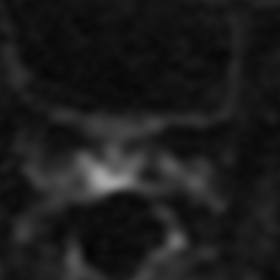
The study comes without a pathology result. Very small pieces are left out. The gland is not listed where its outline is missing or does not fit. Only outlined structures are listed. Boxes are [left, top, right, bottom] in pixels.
{"study": "Prostate MRI, high b-value DWI (b = 1500)", "lesion": "prostate region, mostly right of the midline; box [65, 142, 156, 207]"}